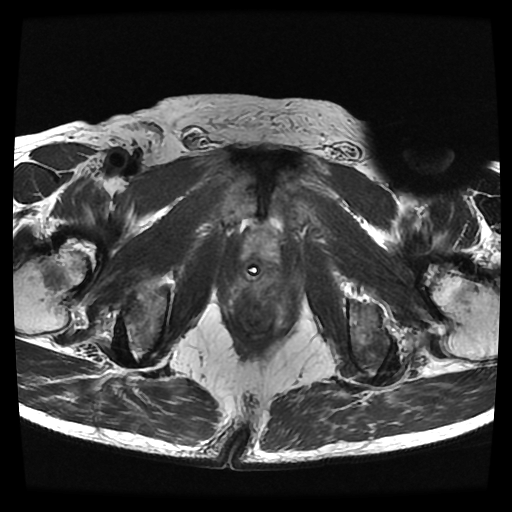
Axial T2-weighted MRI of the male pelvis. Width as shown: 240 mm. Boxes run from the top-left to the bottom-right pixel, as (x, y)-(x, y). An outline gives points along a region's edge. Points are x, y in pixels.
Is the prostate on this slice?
Yes.
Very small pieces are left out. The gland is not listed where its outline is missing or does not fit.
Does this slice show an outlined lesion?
No.
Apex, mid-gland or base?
Apex.
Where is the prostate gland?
Outline (265, 223) (284, 231) (288, 274) (275, 288) (247, 290) (235, 279) (235, 251) (247, 229).
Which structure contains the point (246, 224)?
The periprostatic adipose tissue.